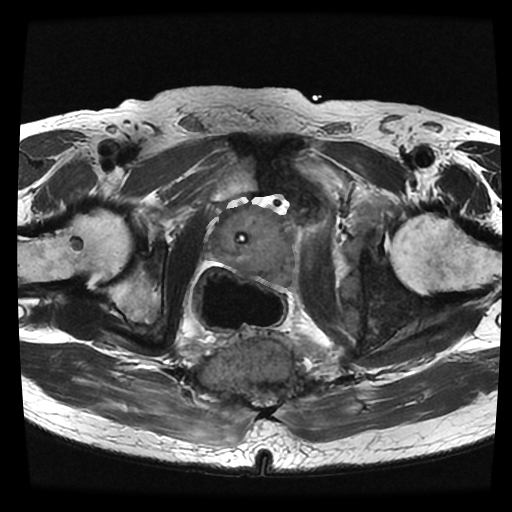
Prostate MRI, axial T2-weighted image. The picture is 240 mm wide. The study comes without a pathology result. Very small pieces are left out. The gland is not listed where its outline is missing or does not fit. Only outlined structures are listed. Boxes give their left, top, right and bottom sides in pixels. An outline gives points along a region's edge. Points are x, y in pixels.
This slice is at the mid-gland. Prostate gland: box left=202, top=202, right=298, bottom=295. Periprostatic adipose tissue: outline (275, 193) (283, 194) (290, 202) (286, 216) (265, 206) (262, 207) (249, 202) (224, 212) (205, 229) (216, 212) (229, 201) (245, 195) (266, 196). It lies anterior to the gland. In the midline the fat in front of the gland is 4 mm thick. Fat-to-gland area ratio on this slice: about 0.1. The lesion (left side of the gland): box left=235, top=206, right=292, bottom=288. It measures 43 x 26 mm. It takes up about 50% of the gland's cross-section. The gland measures 45 mm transverse by 44 mm anteroposterior on this slice.